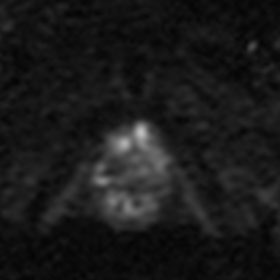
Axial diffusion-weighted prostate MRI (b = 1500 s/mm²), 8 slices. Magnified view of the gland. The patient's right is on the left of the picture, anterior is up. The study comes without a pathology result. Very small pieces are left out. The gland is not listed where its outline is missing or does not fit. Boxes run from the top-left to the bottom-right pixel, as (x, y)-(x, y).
Picture 1. The prostate gland is at box (92, 117)-(171, 193).
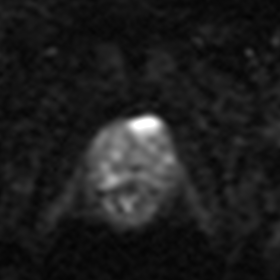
Picture 2. The prostate gland is at box (79, 107)-(187, 200). Lesion 1 lies in the left anterior gland, crossing the midline: box (120, 114)-(171, 155).
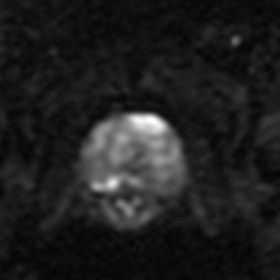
Picture 3. The prostate gland is at box (70, 104)-(197, 203). Lesion 1 (left anterior gland, crossing the midline): box (124, 111)-(175, 152).
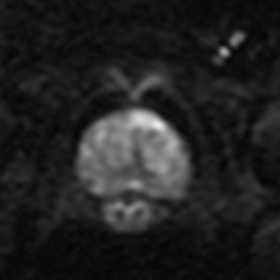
Picture 4. The prostate gland is at box (76, 104)-(194, 206). Lesion 2 lies in the right anterior gland: box (89, 126)-(117, 149).
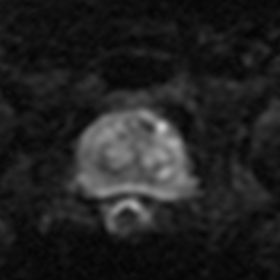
Picture 5. The prostate gland is at box (70, 104)-(203, 206). Lesion 2 is in the right anterior gland, at box (95, 117)-(133, 149).
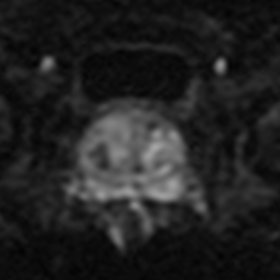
Picture 6. Prostate gland: box (70, 98)-(206, 203). Lesion 3 (left side of the gland): box (140, 130)-(175, 165).
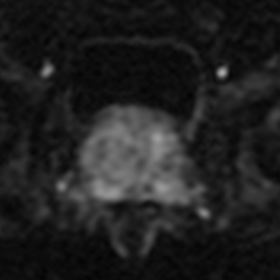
Picture 7. Position of the prostate gland: box (79, 101)-(210, 206).
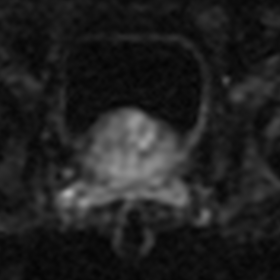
Picture 8. The prostate gland is at box (70, 107)-(184, 193).
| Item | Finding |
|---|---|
| Lesion 1 | left anterior gland, crossing the midline; pictures 2 to 3; markedly hyperintense to the adjacent tissue on picture 3 |
| Lesion 2 | right anterior gland; pictures 4 to 5, largest on picture 5 |
| Lesion 3 | left side of the gland; picture 6; hyperintense to the adjacent tissue |